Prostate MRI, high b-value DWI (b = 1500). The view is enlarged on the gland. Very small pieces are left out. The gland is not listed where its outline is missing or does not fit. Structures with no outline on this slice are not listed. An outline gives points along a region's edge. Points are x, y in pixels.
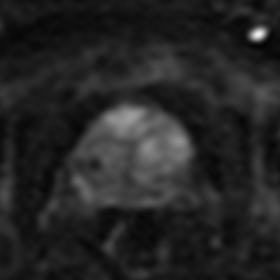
{"prostate": "outline (112, 93) (148, 93) (194, 120) (203, 150) (199, 175) (174, 204) (109, 212) (82, 200) (65, 180) (65, 136) (86, 109)", "lesion": "anterior gland on both sides of the midline; outline (124, 96) (144, 97) (165, 114) (169, 132) (159, 147) (124, 155) (99, 142) (95, 114); about 25% of the gland's cross-section; hyperintense to the adjacent tissue"}